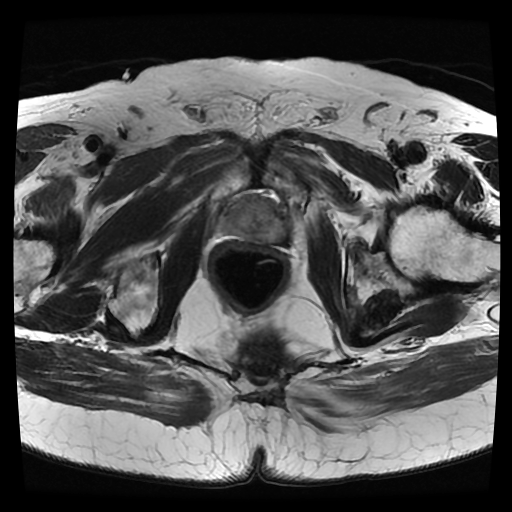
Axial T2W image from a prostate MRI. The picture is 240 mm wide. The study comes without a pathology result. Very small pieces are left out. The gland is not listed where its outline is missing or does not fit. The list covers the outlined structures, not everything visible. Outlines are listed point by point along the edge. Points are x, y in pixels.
Position of the prostate gland: outline (245, 196) (274, 201) (285, 208) (292, 235) (289, 245) (276, 247) (264, 241) (213, 231) (215, 216). Position of the periprostatic fat: outline (252, 188) (271, 188) (276, 192) (280, 201) (270, 201) (264, 197) (246, 196) (244, 198) (234, 198) (238, 192). It is outlined anterior to the prostate. Fat-to-gland area ratio on this slice: about 0.1. The lesion lies in the left side of the gland: outline (268, 211) (282, 213) (289, 236) (285, 244) (273, 243) (254, 235) (256, 218). It measures 18 x 15 mm. It takes up about 30% of the gland's cross-section. The gland measures 38 mm transverse by 24 mm anteroposterior on this slice.